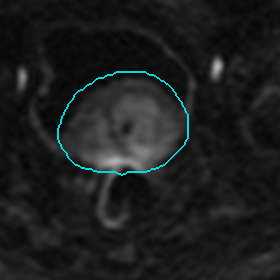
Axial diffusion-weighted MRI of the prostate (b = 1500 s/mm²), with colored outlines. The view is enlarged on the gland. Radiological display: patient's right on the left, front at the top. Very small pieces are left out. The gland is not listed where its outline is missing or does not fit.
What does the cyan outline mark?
The prostate gland.